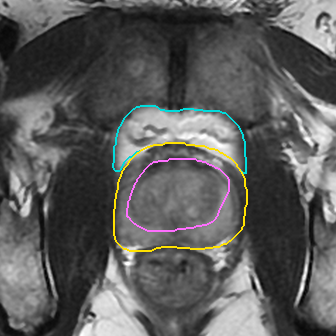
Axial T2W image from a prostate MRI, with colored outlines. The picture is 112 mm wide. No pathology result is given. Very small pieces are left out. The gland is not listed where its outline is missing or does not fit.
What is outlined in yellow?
The prostate gland.
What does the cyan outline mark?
The periprostatic fat.
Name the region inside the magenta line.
The central gland.
The slice passes through the prostate at the mid-gland. The gland measures 44 mm transverse by 35 mm anteroposterior on this slice. The central gland makes up about 50% of the gland's cross-section.